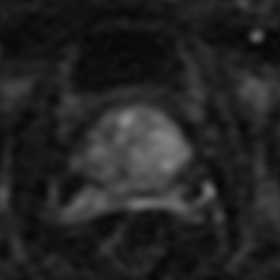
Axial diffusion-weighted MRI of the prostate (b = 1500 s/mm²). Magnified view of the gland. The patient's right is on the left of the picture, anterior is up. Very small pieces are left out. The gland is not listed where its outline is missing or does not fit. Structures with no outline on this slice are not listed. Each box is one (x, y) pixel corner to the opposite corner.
The prostate is at box (66, 94) to (194, 203). This slice has no outlined lesion.